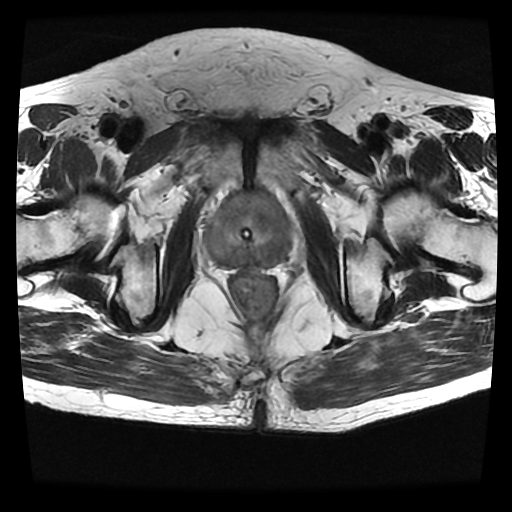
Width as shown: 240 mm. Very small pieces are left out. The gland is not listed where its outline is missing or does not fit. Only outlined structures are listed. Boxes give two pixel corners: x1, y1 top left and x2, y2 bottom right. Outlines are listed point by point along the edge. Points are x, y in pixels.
Prostate MRI, axial T2-weighted image. The prostate is at box x1=204 y1=188 x2=299 y2=275. Position of the periprostatic fat: outline 257,175 272,177 284,188 304,224 306,244 301,247 299,227 285,205 267,190 246,188 228,195 214,210 204,234 204,248 210,266 198,266 193,249 192,230 192,216 197,201 213,183 224,176 245,180. It lies anterior to and on both sides of the gland, more on the right. Its area is about 0.4 times that of the gland on this slice. The lesion (left posterior gland, crossing the midline): outline 279,218 288,220 295,243 295,253 286,264 276,271 261,271 253,266 228,269 223,265 223,258 230,250 270,239 272,225. Size on this slice: 37 x 20 mm. It takes up about 30% of the gland's cross-section. It is mildly hypointense to the adjacent prostate tissue. The gland measures 45 mm transverse by 41 mm anteroposterior on this slice.